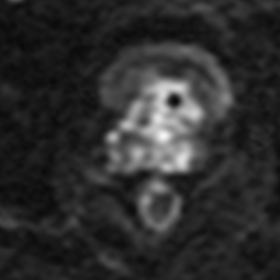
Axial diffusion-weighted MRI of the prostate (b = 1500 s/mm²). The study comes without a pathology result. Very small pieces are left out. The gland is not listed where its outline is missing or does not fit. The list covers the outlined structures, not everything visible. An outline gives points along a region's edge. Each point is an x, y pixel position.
{"prostate": "outline 148,62 179,65 207,78 208,93 221,113 221,163 202,189 110,193 87,171 83,127 95,105 117,80", "lesion": "gland on both sides of the midline; outline 141,83 161,91 169,127 200,141 200,166 187,179 112,176 97,159 97,141 112,109; about 45% of the gland's cross-section; hyperintense to the adjacent tissue"}